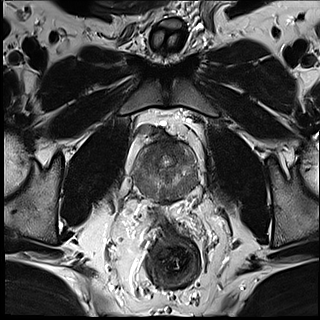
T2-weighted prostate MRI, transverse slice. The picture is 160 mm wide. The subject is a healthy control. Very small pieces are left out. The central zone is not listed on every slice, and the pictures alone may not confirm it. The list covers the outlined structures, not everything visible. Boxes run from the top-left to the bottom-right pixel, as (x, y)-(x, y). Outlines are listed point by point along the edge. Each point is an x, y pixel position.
- The peripheral zone (PZ) lies on both sides: on the right at box (135, 146)-(157, 199); on the left at outline (183, 145) (189, 146) (193, 151) (199, 162) (199, 172) (196, 185) (187, 195) (180, 198) (174, 192) (174, 188) (184, 173).
- Transition zone: box (149, 154)-(184, 187).
- The central zone is at box (156, 188)-(178, 203).
- Anterior fibromuscular stroma: box (155, 142)-(182, 155).